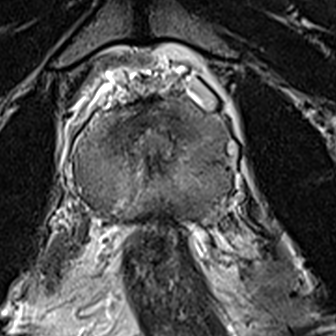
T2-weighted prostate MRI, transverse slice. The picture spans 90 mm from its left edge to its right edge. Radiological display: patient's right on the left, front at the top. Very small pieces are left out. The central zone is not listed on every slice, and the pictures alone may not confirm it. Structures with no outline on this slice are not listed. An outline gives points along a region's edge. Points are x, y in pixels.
Peripheral zone (PZ): right part outline 109,110 123,110 131,117 113,129 104,148 115,159 149,175 147,186 115,219 93,209 80,192 74,173 80,138; left part outline 174,99 192,105 218,124 227,140 231,181 212,207 204,211 196,211 184,192 171,181 172,173 201,146 201,134 170,107. Transition zone (TZ): outline 155,113 184,119 200,133 196,153 182,165 136,171 105,149 116,124. Central zone: outline 154,178 171,178 192,201 193,211 170,213 153,209 134,219 125,218 130,203 143,193 147,182. Position of the anterior fibromuscular stroma: outline 136,101 163,101 166,106 150,112 123,108. On this slice the prostate is 42 mm wide and 32 mm front to back. The transition zone makes up about 30% of the gland's cross-section.